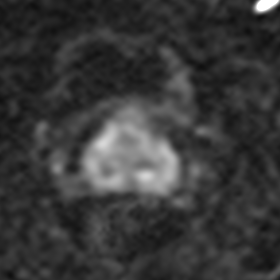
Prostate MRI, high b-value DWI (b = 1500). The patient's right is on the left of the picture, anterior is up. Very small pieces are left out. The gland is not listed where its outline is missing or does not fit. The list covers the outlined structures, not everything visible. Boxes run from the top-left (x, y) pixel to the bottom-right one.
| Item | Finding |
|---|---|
| Prostate | box (83, 103) to (184, 196) |
| Lesion | none outlined |